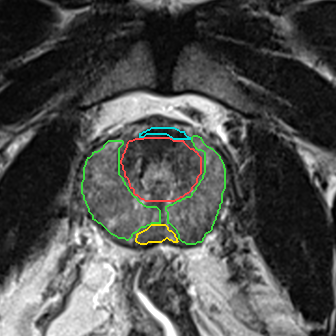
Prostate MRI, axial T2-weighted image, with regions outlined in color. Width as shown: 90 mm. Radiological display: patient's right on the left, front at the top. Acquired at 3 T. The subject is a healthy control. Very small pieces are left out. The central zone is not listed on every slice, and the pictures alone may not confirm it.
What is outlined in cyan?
The anterior fibromuscular stroma.
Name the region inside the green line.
The peripheral zone (PZ).
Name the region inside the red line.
The transition zone (TZ).
The gland measures 39 mm transverse by 31 mm anteroposterior on this slice.